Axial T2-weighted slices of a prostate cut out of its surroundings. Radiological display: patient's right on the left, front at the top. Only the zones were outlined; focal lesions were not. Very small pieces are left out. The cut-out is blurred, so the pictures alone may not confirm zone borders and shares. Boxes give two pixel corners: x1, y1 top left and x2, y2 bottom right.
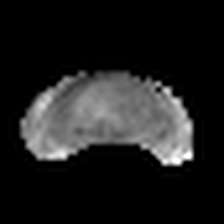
Picture 1. The central gland is at box x1=52 y1=71 x2=161 y2=139.
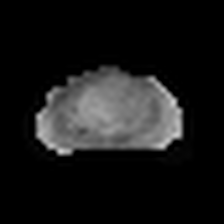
Picture 2. Central gland: box x1=57 y1=66 x2=161 y2=139.
- The gland's cross-section is largest on picture 1.
- The central gland accounts for about 55% of the outlined gland volume.
- The peripheral zone accounts for about 45% of the outlined gland volume.